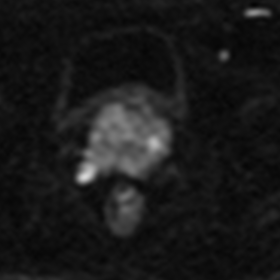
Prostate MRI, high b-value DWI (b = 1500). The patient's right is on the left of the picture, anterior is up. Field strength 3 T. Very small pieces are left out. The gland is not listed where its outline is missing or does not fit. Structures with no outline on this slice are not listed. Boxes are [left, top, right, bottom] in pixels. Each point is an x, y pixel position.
Position of the prostate: box [61, 86, 186, 201]. Lesion 1 is in the right posterior gland, at (89, 168). Lesion 2 lies in the left side of the gland: (155, 148).